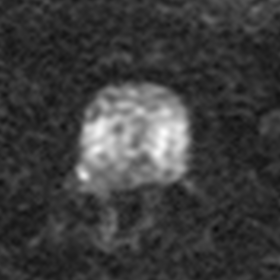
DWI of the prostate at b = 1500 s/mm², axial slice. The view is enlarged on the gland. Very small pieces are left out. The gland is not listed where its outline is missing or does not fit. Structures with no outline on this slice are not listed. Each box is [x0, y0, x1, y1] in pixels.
- Prostate gland: box [72, 77, 196, 198].
- Lesion 1 (left side of the gland): box [151, 122, 177, 160]. Relative to the tissue around it, it is hyperintense.
- Lesion 2 (right side of the gland): box [85, 112, 116, 157]. Relative to the tissue around it, it is hyperintense.